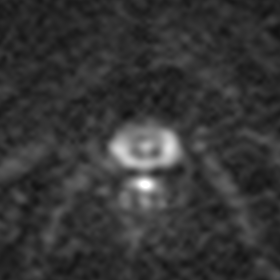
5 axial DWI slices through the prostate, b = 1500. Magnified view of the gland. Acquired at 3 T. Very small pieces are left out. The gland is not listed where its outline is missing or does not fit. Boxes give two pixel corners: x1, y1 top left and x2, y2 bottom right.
Picture 1. Prostate gland: box x1=95 y1=108 x2=199 y2=180.
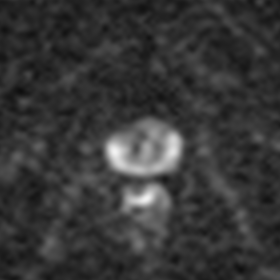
Picture 2. Prostate gland: box x1=95 y1=104 x2=191 y2=184.
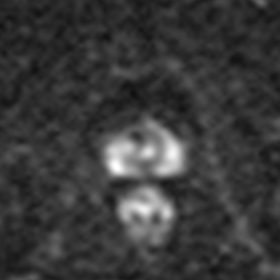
Picture 3. Position of the prostate gland: box x1=95 y1=104 x2=199 y2=188.
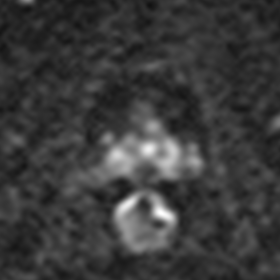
Picture 4. Position of the prostate gland: box x1=87 y1=104 x2=207 y2=188.
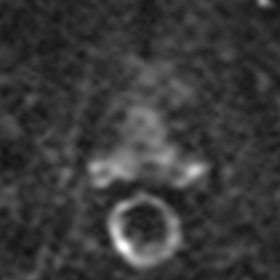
Picture 5. Position of the prostate gland: box x1=75 y1=96 x2=215 y2=200.
- The gland's cross-section is largest on picture 5.
- No lesion is outlined on any slice.